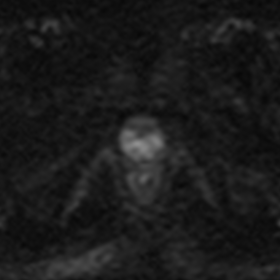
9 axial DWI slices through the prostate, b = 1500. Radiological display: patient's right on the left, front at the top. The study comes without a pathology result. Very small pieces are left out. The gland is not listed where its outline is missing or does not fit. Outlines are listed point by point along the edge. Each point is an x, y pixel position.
Picture 1. The prostate gland is at outline 128,115 155,115 162,122 167,132 167,152 161,161 140,164 119,152 119,129.
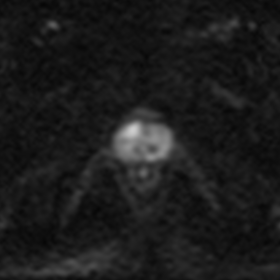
Picture 2. Prostate gland: outline 133,110 158,113 175,132 170,157 156,166 125,166 111,158 111,137 119,119. The lesion (right side of the gland): outline 128,118 142,118 145,121 146,131 137,145 125,150 116,141 116,135.
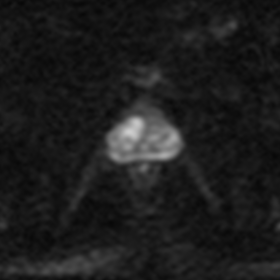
Picture 3. Prostate gland: outline 139,98 161,105 184,129 184,155 177,162 142,162 114,170 102,155 104,133. The lesion lies in the right side of the gland: outline 131,115 139,115 145,118 146,128 143,136 135,144 123,150 117,150 113,145 113,131.
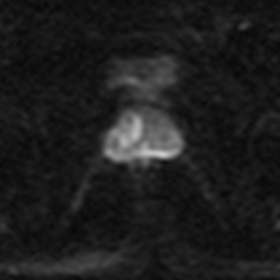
Picture 4. The prostate gland is at outline 130,104 151,104 169,112 189,144 188,152 174,161 106,161 103,134 116,114. The lesion lies in the right side of the gland: outline 128,109 143,114 146,136 137,147 117,150 113,145 113,131.
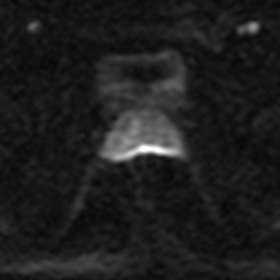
Picture 5. Prostate gland: outline 128,110 164,110 180,126 189,155 144,156 129,164 104,161 97,154 97,146 111,124.
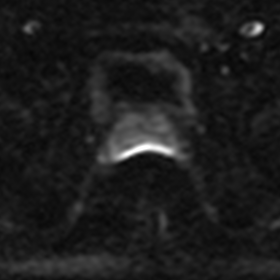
Picture 6. Position of the prostate gland: outline 136,112 168,115 191,148 191,155 182,161 163,156 147,156 124,164 103,166 100,163 100,146 103,140 120,118.
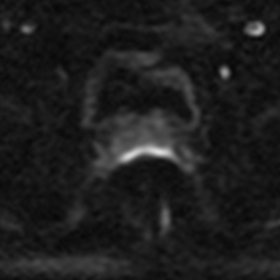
Picture 7. The prostate gland is at outline 151,107 175,113 197,149 199,169 194,174 181,174 163,161 150,161 109,180 97,179 92,174 92,162 97,141 109,120 119,110.
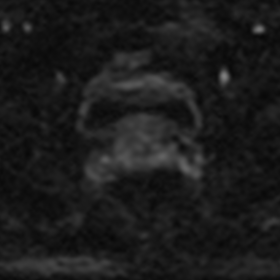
Picture 8. Prostate gland: outline 133,112 174,115 187,131 202,140 213,156 199,182 181,182 174,175 158,174 101,188 79,185 78,163 100,129 108,121.
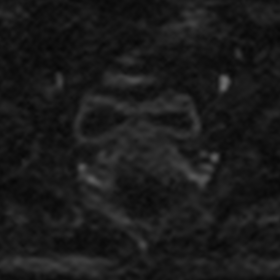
Picture 9. Prostate gland: outline 132,131 177,137 197,163 196,185 168,188 151,182 132,182 104,196 90,196 73,176 73,167 106,140.
Summary: The prostate has its largest area on picture 8. The lesion is in the right side of the gland, on pictures 2 to 4, largest on picture 4; hyperintense to the adjacent tissue on picture 4.